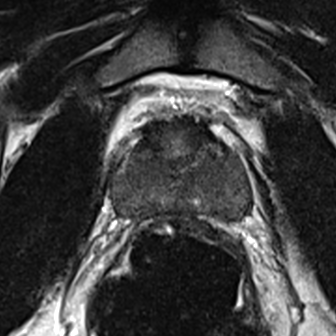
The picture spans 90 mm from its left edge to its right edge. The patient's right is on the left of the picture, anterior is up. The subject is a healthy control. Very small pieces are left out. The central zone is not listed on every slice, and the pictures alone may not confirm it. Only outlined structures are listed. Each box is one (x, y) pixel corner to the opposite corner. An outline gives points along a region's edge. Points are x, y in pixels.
Axial T2-weighted MRI of the prostate. Position of the peripheral zone (PZ): outline 130,153 128,174 132,182 148,194 174,200 208,200 229,194 236,180 233,157 238,157 249,179 248,206 240,218 218,218 188,211 165,211 150,218 119,218 113,204 113,187 119,164. The transition zone (TZ) is at box (152, 127) to (216, 172). The central zone is at box (128, 149) to (236, 198). On this slice the prostate is 36 mm wide and 24 mm front to back. About 25% of the gland's area here is transition zone.